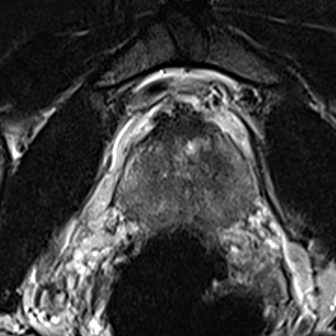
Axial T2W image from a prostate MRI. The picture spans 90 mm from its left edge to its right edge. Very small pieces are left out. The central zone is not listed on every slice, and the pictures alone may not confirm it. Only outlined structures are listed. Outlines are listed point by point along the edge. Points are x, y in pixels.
Findings: The peripheral zone (PZ) lies on both sides: on the right at outline 144,137 154,137 162,143 157,153 158,166 166,179 177,186 181,198 180,207 165,225 138,223 127,210 123,197 123,169; on the left at outline 215,131 229,135 248,164 252,207 240,223 226,223 208,208 229,175 229,159 212,141. Transition zone: outline 185,138 210,140 225,153 230,176 220,190 187,194 159,172 157,152. Position of the central zone (CZ): outline 185,200 201,202 220,222 172,224 170,218. Position of the anterior fibromuscular stroma: outline 172,124 202,124 209,132 190,137 164,137 160,131. On this slice the prostate is 35 mm wide and 27 mm front to back. About 30% of the gland's area here is transition zone.